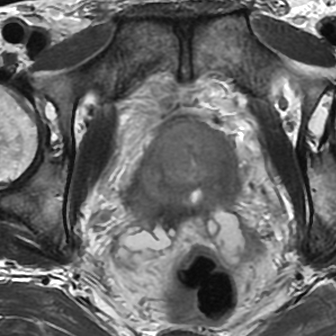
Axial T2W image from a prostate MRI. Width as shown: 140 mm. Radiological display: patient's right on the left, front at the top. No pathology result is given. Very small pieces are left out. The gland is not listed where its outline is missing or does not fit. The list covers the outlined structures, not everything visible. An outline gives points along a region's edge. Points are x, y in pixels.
Findings: Level: mid-gland. Position of the prostate: outline 180,115 214,121 235,138 240,181 232,208 159,228 132,214 127,191 151,134. Central gland: outline 188,120 211,129 225,149 226,168 207,187 174,193 162,176 160,147. Periprostatic adipose tissue: outline 160,72 178,81 216,72 238,86 279,170 289,223 273,232 253,226 250,214 235,204 243,155 234,132 212,114 182,114 160,123 145,139 122,192 130,216 86,248 83,216 114,158 119,108 145,78. It is outlined anterior to and on both sides of the prostate. Anterior midline fat thickness: 14 mm. Fat-to-gland area ratio on this slice: about 1.3. The lesion is in the right posterior peripheral zone, at outline 145,165 160,168 167,188 179,199 179,205 162,219 143,215 135,203 137,181. Size on this slice: 24 x 17 mm. About 35% of the gland's area here is central gland.